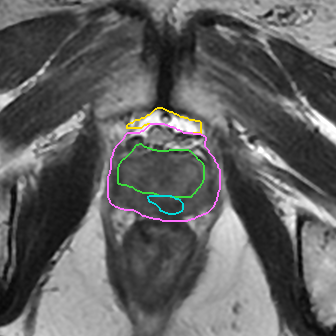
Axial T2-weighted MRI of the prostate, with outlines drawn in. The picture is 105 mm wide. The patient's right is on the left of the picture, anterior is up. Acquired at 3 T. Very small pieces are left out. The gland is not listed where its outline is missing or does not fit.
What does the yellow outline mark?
The periprostatic adipose tissue.
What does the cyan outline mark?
A lesion in the midline posterior peripheral zone.
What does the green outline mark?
The central gland.
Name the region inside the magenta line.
The prostate gland.
The lesion is mildly hypointense to the adjacent prostate tissue. About 45% of the gland's area here is central gland.